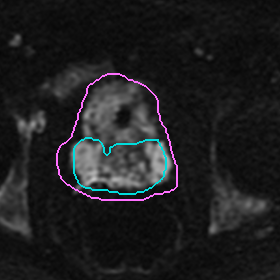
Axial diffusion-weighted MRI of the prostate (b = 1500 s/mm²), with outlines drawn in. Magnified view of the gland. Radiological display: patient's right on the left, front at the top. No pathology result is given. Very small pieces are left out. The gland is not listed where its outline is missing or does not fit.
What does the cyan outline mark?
A lesion in the posterior gland on both sides of the midline.
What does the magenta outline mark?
The prostate gland.
The lesion is hyperintense to the adjacent prostate tissue.